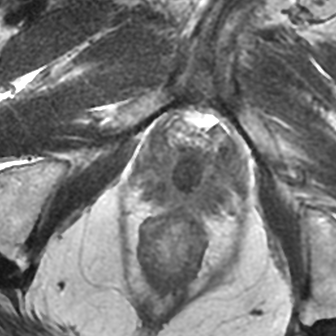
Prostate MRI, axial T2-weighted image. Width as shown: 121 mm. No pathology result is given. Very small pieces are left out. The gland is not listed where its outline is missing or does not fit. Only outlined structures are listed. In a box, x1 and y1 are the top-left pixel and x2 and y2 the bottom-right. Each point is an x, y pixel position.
- Level: apex.
- Position of the prostate gland: box x1=140 y1=135 x2=241 y2=218.
- Central gland: (189, 171).
- The periprostatic fat is at (181, 118). It is outlined anterior to the prostate. Anterior midline fat thickness: 11 mm.
- No lesion is outlined on this slice.